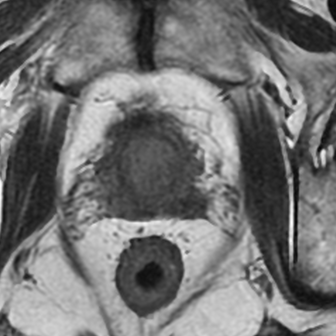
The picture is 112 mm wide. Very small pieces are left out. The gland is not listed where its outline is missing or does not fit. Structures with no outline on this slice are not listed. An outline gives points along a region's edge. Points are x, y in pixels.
{"study": "T2-weighted prostate MRI, transverse slice", "level": "base", "prostate": "outline 147,110 181,118 213,155 221,209 210,229 116,233 88,218 89,174 102,140", "periprostatic adipose tissue": "outline 111,66 135,70 179,66 224,88 240,121 243,140 244,231 229,232 219,225 223,208 217,188 219,163 199,142 188,121 168,108 127,112 107,125 90,161 83,203 85,226 74,233 67,231 58,195 59,145 66,117 81,85; anterior to and on both sides of the gland; 13 mm thick in the anterior midline; 1.1 times the gland's area", "lesion": "prostate region, across the midline, in 2 parts on this slice; outline 116,183 130,184 155,207 157,217 148,226 120,225 105,215 106,191; outline 192,153 202,154 210,166 201,186 213,198 211,215 192,226 168,223 157,212 157,194 177,165; about 35% of the gland's cross-section; mildly hypointense to the adjacent tissue", "gland size": "44 x 40 mm (transverse x anteroposterior)"}